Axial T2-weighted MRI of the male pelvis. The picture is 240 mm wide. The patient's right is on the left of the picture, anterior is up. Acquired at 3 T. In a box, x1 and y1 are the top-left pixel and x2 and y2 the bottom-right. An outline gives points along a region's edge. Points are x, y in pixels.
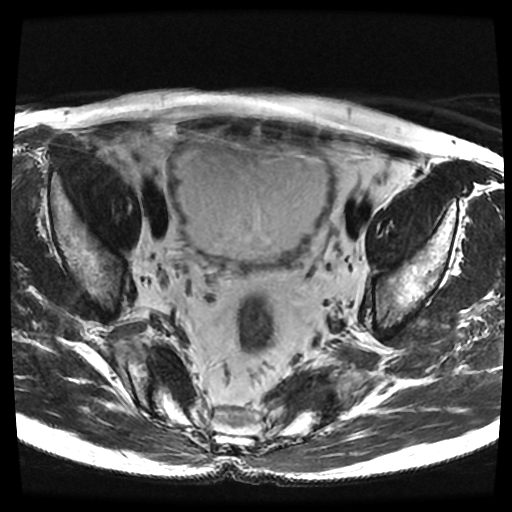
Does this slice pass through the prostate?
The prostate is not on this slice. The slice lies above the base of the gland.